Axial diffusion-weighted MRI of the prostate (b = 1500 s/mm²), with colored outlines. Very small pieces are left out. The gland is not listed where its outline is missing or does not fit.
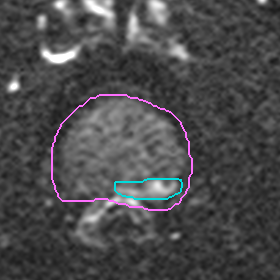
Outlined in magenta: the prostate. The cyan line outlines a lesion in the left posterior gland.
The lesion is hyperintense to the adjacent prostate tissue.